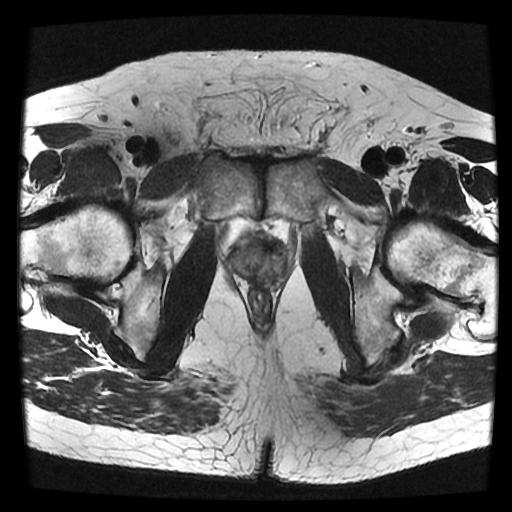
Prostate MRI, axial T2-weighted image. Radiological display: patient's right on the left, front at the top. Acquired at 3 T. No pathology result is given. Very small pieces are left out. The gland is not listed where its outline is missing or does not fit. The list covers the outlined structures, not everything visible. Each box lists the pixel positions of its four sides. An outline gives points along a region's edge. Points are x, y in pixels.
The slice passes through the prostate at the mid-gland. Prostate gland: box left=228, top=229, right=292, bottom=292. Periprostatic fat: outline (270, 212) (290, 214) (301, 223) (303, 239) (299, 247) (295, 247) (294, 243) (285, 236) (271, 231) (252, 229) (238, 236) (222, 260) (219, 259) (214, 244) (214, 226) (218, 220) (225, 215) (239, 213) (250, 213) (262, 218). It lies anterior to and on both sides of the gland. The lesion lies in the left side of the gland, crossing the midline: box left=241, top=231, right=289, bottom=286. It occupies about 50% of the gland on this slice.